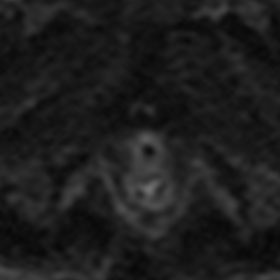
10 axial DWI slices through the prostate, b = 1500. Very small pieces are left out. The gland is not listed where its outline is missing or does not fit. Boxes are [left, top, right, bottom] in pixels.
Picture 1. The prostate is at box [122, 128, 163, 172].
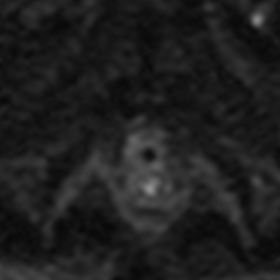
Picture 2. Prostate: box [118, 124, 169, 175].
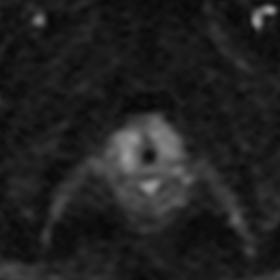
Picture 3. Position of the prostate: box [101, 104, 186, 182]. The lesion lies in the right side of the gland: box [111, 128, 142, 174].
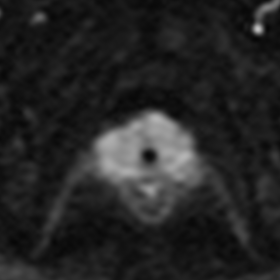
Picture 4. Prostate: box [82, 104, 200, 189]. The lesion lies in the right side of the gland: box [94, 128, 142, 179].
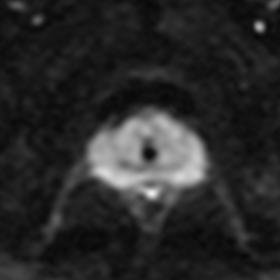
Picture 5. Position of the prostate: box [84, 108, 207, 199].
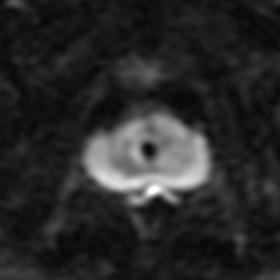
Picture 6. Prostate: box [77, 111, 217, 203].
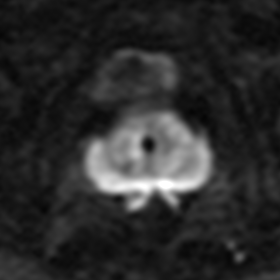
Picture 7. The prostate is at box [84, 104, 214, 199].
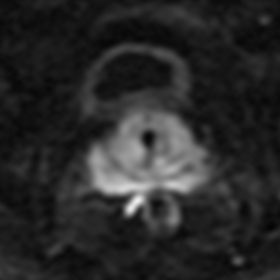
Picture 8. Position of the prostate: box [87, 100, 210, 196].
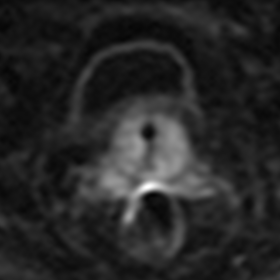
Picture 9. The prostate is at box [111, 107, 203, 182].
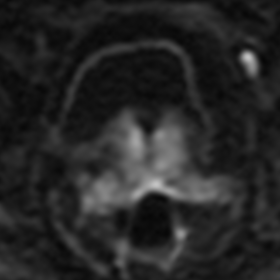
Picture 10. Prostate: box [98, 111, 214, 203].
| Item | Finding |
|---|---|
| Lesion | right side of the gland; pictures 3 to 4, largest on picture 4 |